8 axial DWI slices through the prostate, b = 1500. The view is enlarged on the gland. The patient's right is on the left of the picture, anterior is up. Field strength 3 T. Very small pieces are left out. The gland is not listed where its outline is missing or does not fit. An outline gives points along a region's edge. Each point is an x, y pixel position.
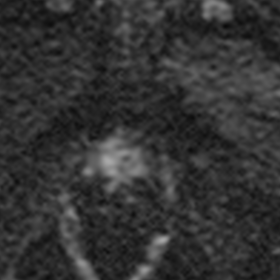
Picture 1. The prostate gland is at outline (119, 114) (149, 134) (169, 160) (169, 184) (157, 199) (107, 197) (93, 191) (81, 176) (80, 155) (86, 135). The lesion lies in the left posterior gland: outline (133, 156) (146, 156) (156, 164) (152, 189) (123, 186) (123, 165).
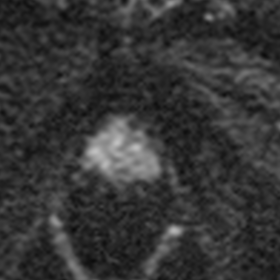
Picture 2. Prostate gland: outline (102, 105) (128, 105) (175, 141) (178, 182) (163, 199) (112, 194) (90, 185) (78, 173) (75, 149) (89, 118). The lesion is in the left side of the gland, at outline (136, 139) (157, 140) (166, 149) (169, 173) (162, 188) (136, 188) (121, 182) (121, 151).
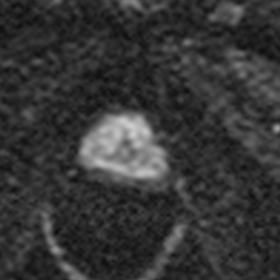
Picture 3. Position of the prostate gland: outline (103, 102) (151, 105) (169, 118) (186, 152) (186, 181) (180, 191) (160, 202) (136, 202) (110, 188) (78, 182) (72, 176) (72, 138) (86, 112). The lesion lies in the left side of the gland: outline (151, 131) (158, 133) (175, 158) (172, 181) (165, 191) (130, 188) (120, 175) (127, 145) (138, 134).
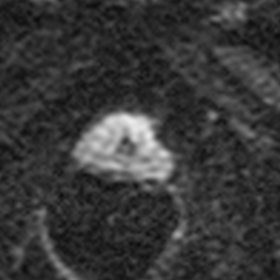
Picture 4. Prostate gland: outline (114, 102) (145, 105) (171, 119) (186, 134) (195, 158) (191, 196) (174, 202) (141, 202) (115, 188) (93, 185) (64, 165) (63, 145) (75, 126) (93, 111). The lesion (left side of the gland): outline (150, 127) (159, 127) (184, 152) (180, 189) (142, 192) (120, 176) (131, 140).
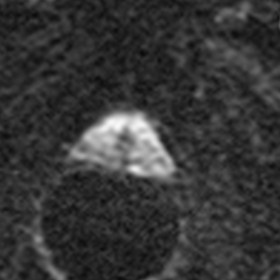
Picture 5. The prostate gland is at outline (116, 98) (153, 101) (195, 151) (196, 172) (183, 197) (132, 195) (106, 183) (75, 176) (60, 165) (60, 140) (96, 108). The lesion lies in the left side of the gland: outline (133, 114) (148, 114) (177, 154) (180, 173) (174, 185) (144, 185) (126, 175).
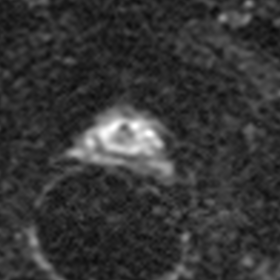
Picture 6. Prostate gland: outline (113, 94) (157, 100) (183, 126) (198, 165) (198, 188) (185, 205) (167, 205) (118, 185) (93, 182) (61, 162) (64, 134) (90, 108). The lesion is in the left side of the gland, at outline (149, 122) (160, 125) (180, 151) (180, 185) (173, 191) (156, 188) (135, 159) (135, 135).
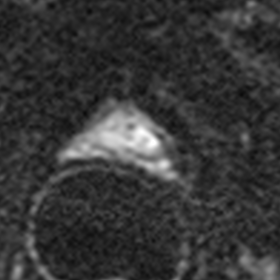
Picture 7. The prostate gland is at outline (122, 88) (146, 97) (177, 123) (189, 152) (189, 173) (183, 182) (132, 179) (96, 162) (75, 144) (75, 120) (81, 108). The lesion (left side of the gland): outline (134, 121) (152, 122) (170, 140) (165, 166) (141, 166) (131, 158) (128, 126).
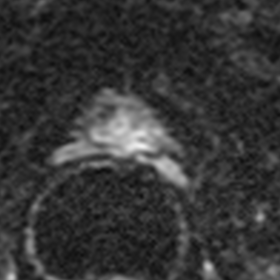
Picture 8. The prostate gland is at outline (118, 96) (156, 105) (167, 124) (183, 134) (183, 159) (175, 170) (157, 177) (127, 177) (87, 151) (82, 128) (89, 115). The lesion is in the left side of the gland, crossing the midline, at outline (133, 125) (154, 128) (166, 137) (166, 156) (163, 159) (142, 159) (137, 162) (118, 159) (118, 140).
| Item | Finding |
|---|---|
| Lesion | left side of the gland; pictures 1 to 8 |